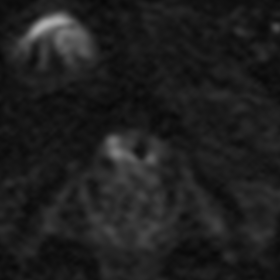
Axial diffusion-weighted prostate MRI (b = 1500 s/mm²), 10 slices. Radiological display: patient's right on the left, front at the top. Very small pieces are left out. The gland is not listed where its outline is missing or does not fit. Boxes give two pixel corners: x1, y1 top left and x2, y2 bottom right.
Picture 1. The prostate is at box x1=97 y1=129 x2=169 y2=190.
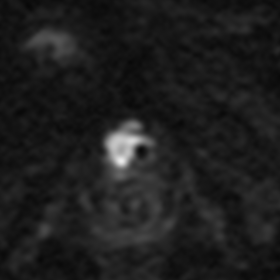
Picture 2. Prostate: box x1=101 y1=112 x2=159 y2=176. The lesion is in the right side of the gland, crossing the midline, at box x1=105 y1=125 x2=145 y2=166.
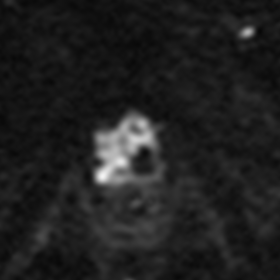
Picture 3. The prostate is at box x1=84 y1=108 x2=166 y2=190. The lesion (gland on both sides of the midline): box x1=91 y1=115 x2=155 y2=183.
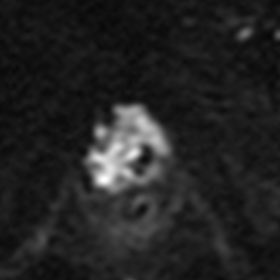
Picture 4. Prostate: box x1=80 y1=94 x2=176 y2=200. The lesion (gland on both sides of the midline): box x1=91 y1=101 x2=169 y2=190.
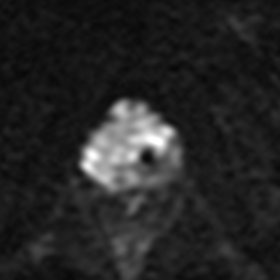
Picture 5. Prostate: box x1=77 y1=94 x2=190 y2=194. The lesion is in the right side of the gland, crossing the midline, at box x1=87 y1=105 x2=169 y2=183.
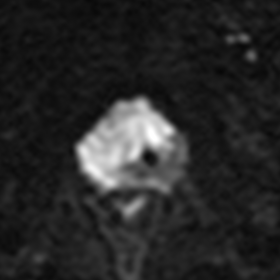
Picture 6. Prostate: box x1=70 y1=94 x2=196 y2=197. The lesion lies in the right side of the gland, crossing the midline: box x1=77 y1=101 x2=173 y2=187.
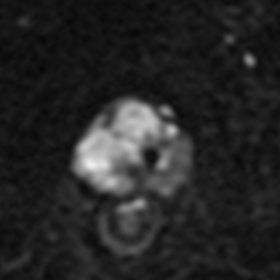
Picture 7. Position of the prostate: box x1=67 y1=91 x2=200 y2=207. The lesion (right side of the gland, crossing the midline): box x1=70 y1=98 x2=159 y2=190.
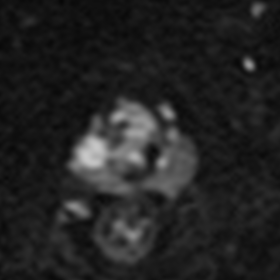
Picture 8. Position of the prostate: box x1=63 y1=98 x2=203 y2=204. The lesion lies in the right side of the gland, crossing the midline: box x1=73 y1=101 x2=159 y2=190.
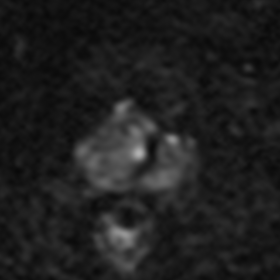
Picture 9. Prostate: box x1=70 y1=94 x2=196 y2=200.
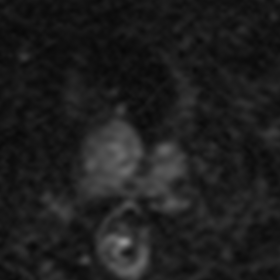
Picture 10. Position of the prostate: box x1=77 y1=118 x2=193 y2=207.
- The lesion is in the right side of the gland, crossing the midline, on pictures 2 to 8; markedly hyperintense to the adjacent tissue on picture 6.